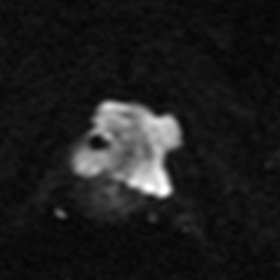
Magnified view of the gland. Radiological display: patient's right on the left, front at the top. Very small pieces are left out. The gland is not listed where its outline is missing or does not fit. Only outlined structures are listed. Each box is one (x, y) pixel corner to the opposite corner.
DWI of the prostate at b = 1500 s/mm², axial slice. The prostate gland is at box (66, 90) to (189, 201). The lesion (gland on both sides of the midline): box (72, 96) to (183, 195). It takes up about 75% of the gland's cross-section.